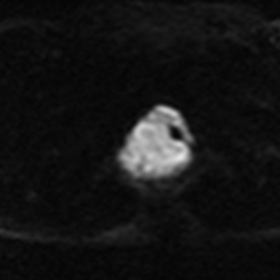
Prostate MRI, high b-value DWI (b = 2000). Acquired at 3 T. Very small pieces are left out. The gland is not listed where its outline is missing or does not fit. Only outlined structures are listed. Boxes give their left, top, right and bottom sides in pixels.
Prostate: box left=114, top=97, right=205, bottom=192. The lesion is in the gland on both sides of the midline, at box left=118, top=106, right=191, bottom=183. It occupies about 60% of the gland on this slice.